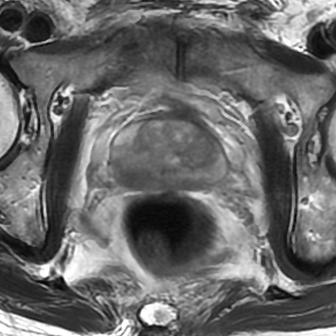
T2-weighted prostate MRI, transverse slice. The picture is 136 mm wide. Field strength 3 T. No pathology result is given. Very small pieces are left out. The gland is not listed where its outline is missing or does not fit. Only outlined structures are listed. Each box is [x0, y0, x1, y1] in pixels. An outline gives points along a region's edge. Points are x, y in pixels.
- Level: mid-gland.
- The prostate gland is at box [101, 109, 234, 202].
- Periprostatic fat: outline 141,70 168,70 180,78 214,75 240,85 251,96 269,144 268,236 258,234 244,217 218,198 238,175 236,156 224,133 199,113 156,102 127,108 107,124 100,139 97,195 71,222 71,164 85,107 102,86. It is outlined anterior to and on both sides of the prostate. Anterior midline fat thickness: 14 mm.
- The lesion is in the right posterior gland, crossing the midline, at box [108, 143, 197, 196]. Size on this slice: 39 x 20 mm. It takes up about 35% of the gland's cross-section.